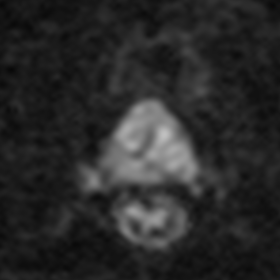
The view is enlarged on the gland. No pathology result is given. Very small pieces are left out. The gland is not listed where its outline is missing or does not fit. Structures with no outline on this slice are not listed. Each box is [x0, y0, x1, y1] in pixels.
- Axial diffusion-weighted MRI of the prostate (b = 1500 s/mm²).
- Position of the prostate: box [94, 98, 207, 189].
- The lesion (gland on both sides of the midline): box [116, 109, 188, 177]. It occupies about 40% of the gland on this slice. It is hyperintense to the adjacent prostate tissue.